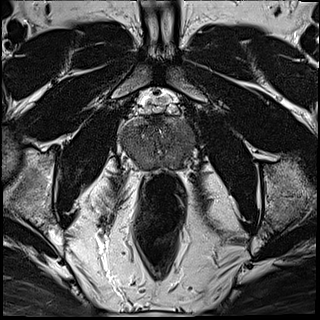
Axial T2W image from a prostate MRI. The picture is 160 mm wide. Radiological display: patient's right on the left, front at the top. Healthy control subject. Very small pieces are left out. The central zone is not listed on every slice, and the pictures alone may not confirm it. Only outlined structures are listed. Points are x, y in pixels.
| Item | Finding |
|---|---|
| Peripheral zone | right (145, 156); left (183, 146) |
| Transition zone | (157, 135) |
| Anterior fibromuscular stroma | (149, 118) |